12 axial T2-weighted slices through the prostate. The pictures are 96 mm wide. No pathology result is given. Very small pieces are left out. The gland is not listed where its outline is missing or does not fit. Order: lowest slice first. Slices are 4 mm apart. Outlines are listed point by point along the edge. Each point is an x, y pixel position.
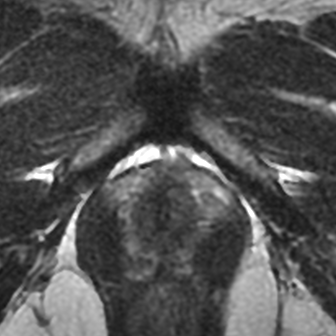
Picture 1, apex. Periprostatic adipose tissue: outline (160, 136) (213, 149) (223, 157) (225, 178) (183, 161) (151, 161) (127, 177) (107, 181) (109, 168) (125, 153).
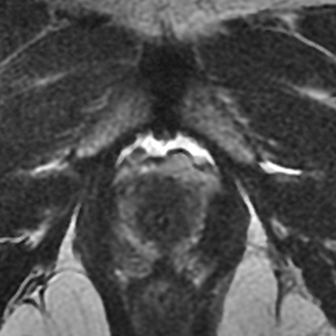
Picture 2, apex. Position of the periprostatic adipose tissue: outline (147, 128) (156, 128) (161, 135) (183, 131) (201, 135) (222, 158) (222, 168) (217, 169) (180, 151) (174, 151) (154, 156) (153, 159) (129, 162) (114, 169) (112, 160) (122, 143) (129, 136). The lesion lies in the left anterior gland: outline (173, 175) (189, 175) (200, 188) (202, 203) (198, 214) (188, 213) (168, 195) (168, 181).
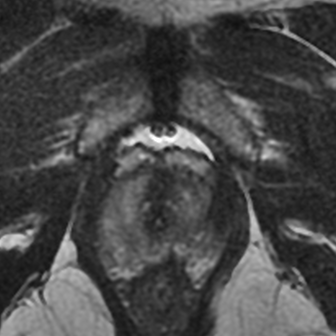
Picture 3, apex. Periprostatic adipose tissue: outline (138, 121) (186, 125) (216, 149) (216, 160) (185, 154) (150, 155) (141, 150) (116, 152) (116, 138). The lesion is in the left side of the gland, at outline (180, 173) (216, 187) (217, 215) (189, 243) (158, 244) (163, 186).
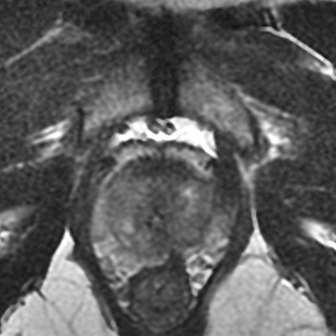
Picture 4, apex. Position of the periprostatic adipose tissue: outline (135, 115) (189, 115) (205, 120) (218, 131) (219, 154) (214, 156) (187, 139) (137, 139) (111, 149) (109, 138) (114, 128). The lesion is in the left side of the gland, crossing the midline, at outline (186, 178) (218, 181) (220, 209) (213, 230) (189, 250) (138, 257) (131, 249) (132, 234) (139, 227) (156, 231) (161, 196).
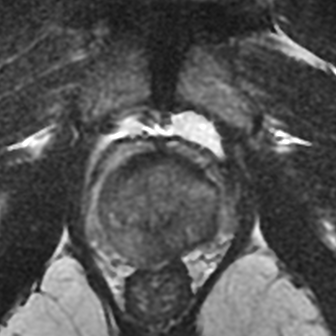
Picture 5, mid-gland. Position of the periprostatic adipose tissue: outline (141, 107) (161, 112) (192, 110) (211, 118) (227, 140) (225, 165) (218, 165) (202, 149) (185, 138) (124, 136) (114, 141) (101, 155) (94, 164) (88, 183) (82, 187) (81, 156) (91, 137) (109, 118) (124, 110). The lesion (left side of the gland, crossing the midline): outline (194, 174) (213, 180) (219, 191) (220, 216) (212, 239) (164, 257) (145, 255) (143, 235) (169, 212).
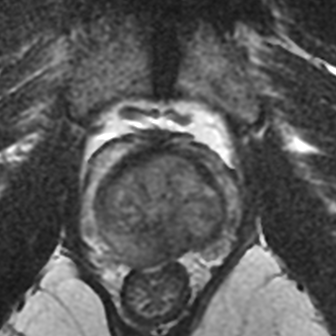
Picture 6, mid-gland. The periprostatic adipose tissue is at outline (136, 92) (156, 99) (197, 99) (219, 108) (237, 139) (238, 170) (203, 140) (180, 130) (125, 133) (81, 162) (81, 145) (91, 125) (111, 105). The lesion (left posterior gland): outline (207, 187) (218, 187) (228, 195) (227, 222) (217, 239) (190, 252) (173, 228) (171, 215) (182, 199).
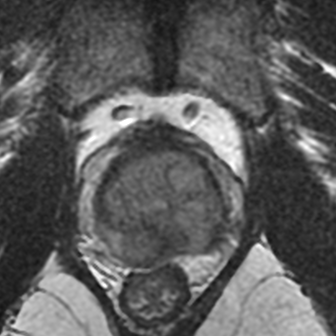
Picture 7, mid-gland. Position of the periprostatic adipose tissue: outline (132, 87) (146, 95) (187, 90) (219, 99) (238, 120) (250, 162) (248, 178) (235, 177) (200, 135) (170, 123) (146, 123) (120, 133) (72, 177) (71, 146) (83, 115) (103, 95). The lesion (left side of the gland, crossing the midline): outline (188, 153) (205, 158) (223, 183) (220, 234) (197, 255) (125, 260) (124, 241) (156, 225) (168, 204) (165, 170).
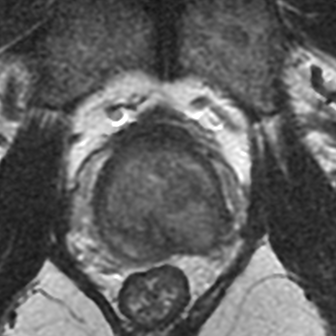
Picture 8, mid-gland. The periprostatic adipose tissue is at outline (132, 69) (144, 69) (160, 81) (197, 69) (235, 97) (248, 115) (256, 143) (250, 186) (241, 186) (212, 133) (181, 113) (135, 115) (118, 122) (89, 148) (63, 183) (68, 130) (77, 106) (114, 74). The lesion (left side of the gland): outline (186, 163) (208, 172) (213, 200) (224, 211) (223, 234) (200, 250) (162, 245) (155, 226) (162, 187).
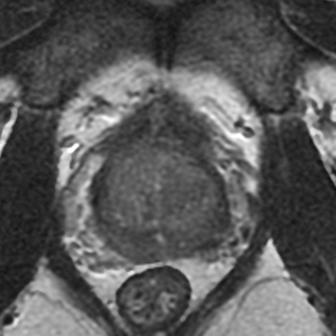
Picture 9, base. Position of the periprostatic adipose tissue: outline (131, 56) (164, 67) (207, 61) (240, 83) (268, 130) (263, 184) (256, 198) (250, 197) (245, 168) (222, 131) (184, 100) (153, 102) (126, 112) (61, 182) (54, 182) (55, 146) (73, 97) (102, 68). The lesion lies in the left side of the gland: outline (186, 160) (210, 165) (234, 197) (226, 232) (193, 252) (168, 248) (154, 220) (157, 184).
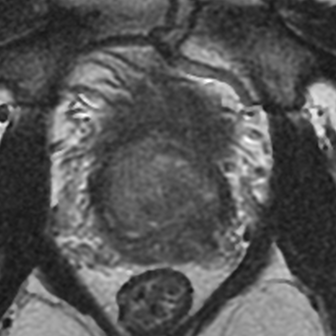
Picture 10, base. Position of the prostate: outline (157, 134) (195, 147) (229, 195) (221, 243) (179, 265) (125, 258) (101, 236) (93, 212) (101, 161) (124, 142).
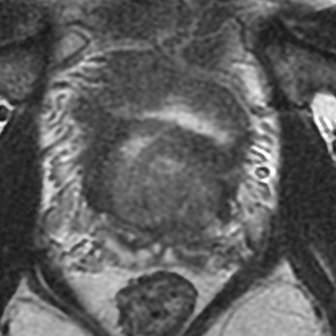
Picture 11, base. The prostate is at outline (151, 129) (185, 136) (229, 186) (229, 212) (196, 236) (148, 238) (102, 190) (107, 157).
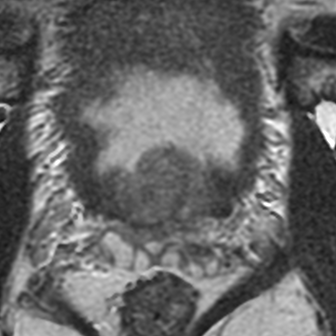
Picture 12, base. The prostate is at outline (149, 147) (190, 156) (196, 191) (170, 228) (136, 235) (110, 218) (105, 190).
Prostate: 53 mm transverse, 47 mm anteroposterior, 48 mm craniocaudal; outlined volume about 58 mL. The lesion: left side of the gland, apex to base, outlined on pictures 2 to 9, largest on picture 7 (36 x 22 mm), about 10 mL. The outlined periprostatic adipose tissue has a volume of about 16 mL, 0.3 times that of the gland.